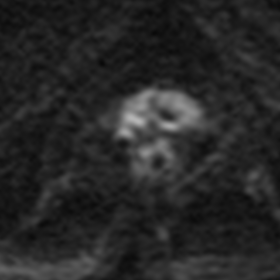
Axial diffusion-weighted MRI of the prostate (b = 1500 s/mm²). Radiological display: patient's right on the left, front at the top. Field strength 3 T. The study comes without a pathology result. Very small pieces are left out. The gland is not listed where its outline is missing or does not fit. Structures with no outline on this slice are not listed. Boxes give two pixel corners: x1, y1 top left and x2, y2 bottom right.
Position of the prostate gland: box x1=94 y1=77 x2=220 y2=165. The lesion is in the right side of the gland, crossing the midline, at box x1=104 y1=97 x2=190 y2=152. It occupies about 35% of the gland on this slice. Relative to the tissue around it, it is hyperintense.